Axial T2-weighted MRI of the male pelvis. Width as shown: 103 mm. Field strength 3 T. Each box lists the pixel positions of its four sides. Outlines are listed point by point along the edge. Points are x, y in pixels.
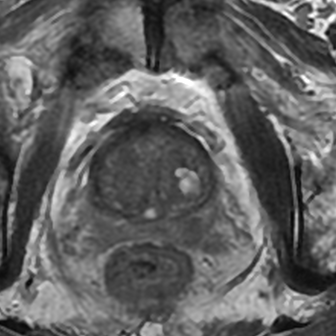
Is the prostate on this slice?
Yes.
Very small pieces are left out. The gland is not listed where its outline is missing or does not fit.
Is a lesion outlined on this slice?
Yes, one.
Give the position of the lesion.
Outline (197, 211) (208, 221) (207, 235) (198, 248) (184, 250) (178, 244) (178, 226) (186, 215).
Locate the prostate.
Outline (129, 106) (179, 110) (223, 156) (226, 205) (212, 251) (185, 256) (151, 237) (99, 242) (73, 221) (65, 197) (70, 162) (101, 121).
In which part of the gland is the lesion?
In the left posterior gland.
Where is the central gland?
Outline (150, 110) (176, 118) (201, 143) (217, 187) (208, 200) (164, 219) (118, 219) (93, 194) (94, 160) (118, 130).
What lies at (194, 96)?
The periprostatic adipose tissue.